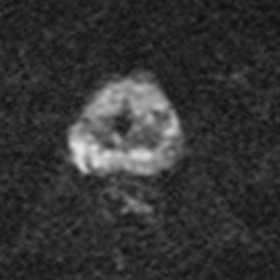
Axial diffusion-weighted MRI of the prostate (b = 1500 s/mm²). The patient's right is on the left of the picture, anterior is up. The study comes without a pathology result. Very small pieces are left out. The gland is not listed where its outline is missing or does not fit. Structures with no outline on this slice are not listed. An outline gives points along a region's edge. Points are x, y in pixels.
Position of the prostate gland: outline 119,74 159,79 170,90 188,129 187,159 160,176 84,177 63,156 65,135 80,105. The lesion is in the right posterior gland, crossing the midline, at outline 73,137 100,137 102,141 112,147 144,149 155,155 155,166 80,166 70,155 70,143. It is hyperintense to the adjacent prostate tissue.